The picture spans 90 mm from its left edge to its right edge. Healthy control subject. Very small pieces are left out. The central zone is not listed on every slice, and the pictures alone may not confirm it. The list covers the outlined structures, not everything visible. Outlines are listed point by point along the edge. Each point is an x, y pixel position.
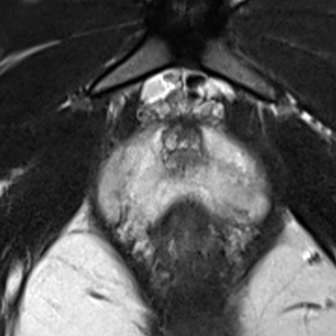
T2-weighted prostate MRI, transverse slice. Position of the peripheral zone (PZ): outline (156, 121) (166, 123) (159, 138) (159, 156) (174, 175) (199, 175) (213, 162) (210, 147) (200, 134) (206, 125) (243, 145) (262, 164) (271, 184) (271, 201) (262, 217) (235, 220) (208, 210) (204, 203) (187, 203) (161, 216) (148, 229) (122, 229) (109, 223) (101, 210) (103, 168) (125, 139). Anterior fibromuscular stroma (AFMS): outline (177, 117) (194, 117) (200, 123) (200, 130) (183, 124) (169, 126) (169, 121).